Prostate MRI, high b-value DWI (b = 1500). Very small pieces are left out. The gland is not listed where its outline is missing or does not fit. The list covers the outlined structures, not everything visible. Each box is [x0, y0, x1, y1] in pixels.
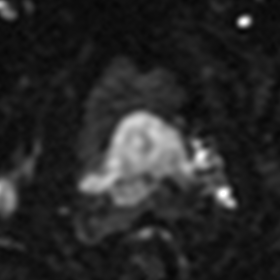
{"prostate gland": "box [85, 104, 188, 204]", "lesion": "none outlined"}